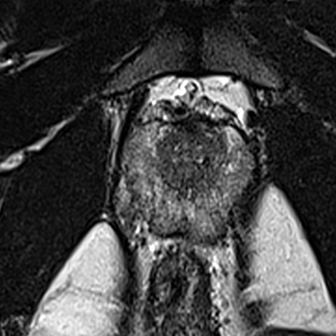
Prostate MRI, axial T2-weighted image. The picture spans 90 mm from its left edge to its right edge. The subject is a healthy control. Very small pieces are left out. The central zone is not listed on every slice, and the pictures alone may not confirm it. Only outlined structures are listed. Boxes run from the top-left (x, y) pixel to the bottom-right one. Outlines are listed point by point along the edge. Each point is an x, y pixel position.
Findings: The peripheral zone lies on both sides: on the right at box (126, 124) to (175, 223); on the left at outline 229,125 248,141 254,174 223,233 209,237 192,218 190,200 222,169. The transition zone (TZ) is at box (161, 130) to (223, 191). The anterior fibromuscular stroma is at box (171, 120) to (219, 133). The gland measures 34 mm transverse by 32 mm anteroposterior on this slice. The peripheral zone is hyperintense to the transition zone.